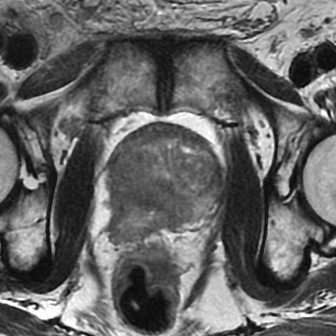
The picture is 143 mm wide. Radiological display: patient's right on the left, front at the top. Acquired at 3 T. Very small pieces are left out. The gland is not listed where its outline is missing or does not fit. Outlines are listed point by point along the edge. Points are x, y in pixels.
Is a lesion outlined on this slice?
Yes, one.
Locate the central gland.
Outline (167, 136) (208, 151) (214, 181) (201, 195) (178, 196) (154, 174) (143, 144).
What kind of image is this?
Prostate MRI, axial T2-weighted image.
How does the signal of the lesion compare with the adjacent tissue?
Mildly hypointense.
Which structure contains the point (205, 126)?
The periprostatic fat.
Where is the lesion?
Outline (129, 152) (158, 185) (185, 202) (190, 212) (178, 222) (117, 241) (113, 235) (113, 171) (118, 157).
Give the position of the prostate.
Outline (154, 122) (211, 141) (220, 166) (218, 198) (213, 212) (193, 225) (113, 246) (111, 155) (129, 133).